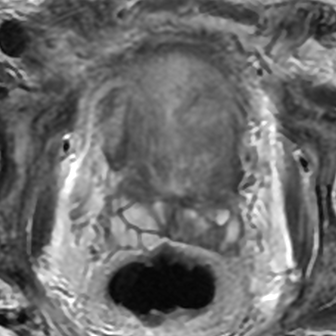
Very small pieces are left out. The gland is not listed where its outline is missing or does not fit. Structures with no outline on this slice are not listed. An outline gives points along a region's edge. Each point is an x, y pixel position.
Axial T2W image from a prostate MRI. Position of the prostate gland: outline 167,52 196,53 240,80 246,129 236,233 224,252 167,239 108,252 96,227 120,166 108,153 102,106 132,59. The lesion lies in the left side of the gland: outline 197,68 221,77 238,104 233,183 212,206 184,203 150,179 152,161 186,144 182,102. It occupies about 30% of the gland on this slice.